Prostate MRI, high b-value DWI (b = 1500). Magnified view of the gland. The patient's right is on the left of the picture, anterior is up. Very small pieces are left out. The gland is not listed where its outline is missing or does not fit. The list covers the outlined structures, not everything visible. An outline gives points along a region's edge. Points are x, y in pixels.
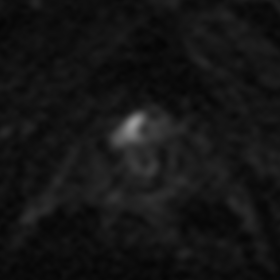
Findings: The prostate gland is at outline 133,110 142,114 160,114 170,119 178,127 178,136 165,145 149,141 110,141 105,133 109,119. This slice has no outlined lesion.